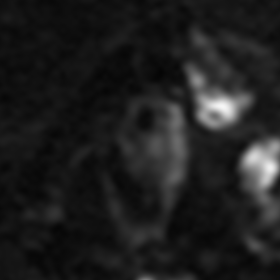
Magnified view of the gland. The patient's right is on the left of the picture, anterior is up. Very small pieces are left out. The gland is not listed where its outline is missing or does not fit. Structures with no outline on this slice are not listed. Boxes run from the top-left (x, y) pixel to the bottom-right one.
Findings: Axial diffusion-weighted MRI of the prostate (b = 1500 s/mm²). Position of the prostate gland: box (108, 87) to (200, 198). The lesion is in the left side of the gland, crossing the midline, at box (125, 100) to (192, 192). It occupies about 50% of the gland on this slice. Relative to the tissue around it, it is markedly hyperintense.